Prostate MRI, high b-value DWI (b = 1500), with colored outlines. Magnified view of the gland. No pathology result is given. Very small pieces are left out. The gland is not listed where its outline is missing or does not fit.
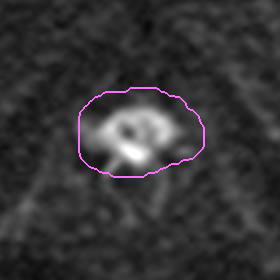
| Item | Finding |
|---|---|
| Magenta | prostate gland |